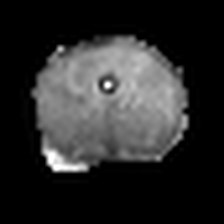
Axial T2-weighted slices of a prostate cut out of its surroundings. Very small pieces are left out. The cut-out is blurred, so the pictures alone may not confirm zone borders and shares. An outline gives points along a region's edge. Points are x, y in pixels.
Picture 1. Position of the peripheral zone (PZ): outline (186, 116) (187, 128) (181, 140) (158, 161) (103, 161) (87, 171) (54, 171) (42, 153) (44, 132) (60, 150) (74, 156) (93, 156) (101, 151) (148, 150) (170, 139).
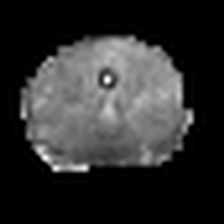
Picture 2. The peripheral zone (PZ) is at outline (185, 109) (192, 110) (193, 122) (183, 138) (182, 148) (173, 154) (171, 160) (159, 166) (95, 166) (87, 171) (54, 171) (32, 149) (27, 138) (29, 132) (40, 140) (53, 140) (71, 150) (87, 151) (95, 156) (107, 155) (112, 151) (138, 150) (153, 141) (165, 139) (177, 127) (178, 116).
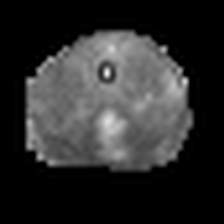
Picture 3. Position of the peripheral zone (PZ): outline (189, 111) (193, 114) (193, 127) (177, 159) (149, 171) (112, 171) (106, 166) (49, 166) (38, 160) (36, 154) (26, 146) (26, 121) (29, 116) (40, 129) (46, 131) (50, 139) (61, 141) (71, 150) (87, 151) (102, 161) (107, 161) (112, 156) (128, 155) (133, 151) (143, 150) (153, 141) (165, 139).
{"central gland": "about 85% of the outlined gland"}